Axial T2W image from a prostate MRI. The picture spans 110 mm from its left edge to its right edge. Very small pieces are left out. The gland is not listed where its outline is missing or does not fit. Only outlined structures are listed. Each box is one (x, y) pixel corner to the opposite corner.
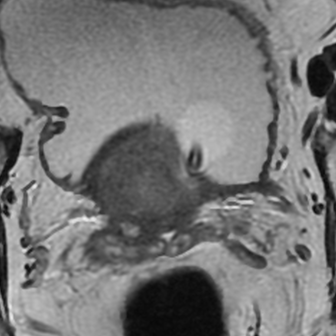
- This slice is at the base.
- Prostate gland: box (99, 147) to (184, 217).
- The central gland is at box (99, 147) to (184, 217).
- This slice has no outlined lesion.